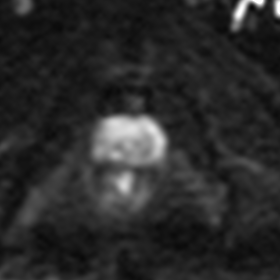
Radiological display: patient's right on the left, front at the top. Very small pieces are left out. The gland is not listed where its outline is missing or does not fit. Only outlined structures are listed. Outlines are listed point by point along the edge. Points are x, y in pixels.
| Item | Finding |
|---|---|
| Study | DWI of the prostate at b = 1500 s/mm², axial slice |
| Prostate gland | outline (107, 110) (144, 110) (170, 122) (171, 141) (159, 167) (130, 168) (92, 156) (88, 134) |
| Lesion | none outlined |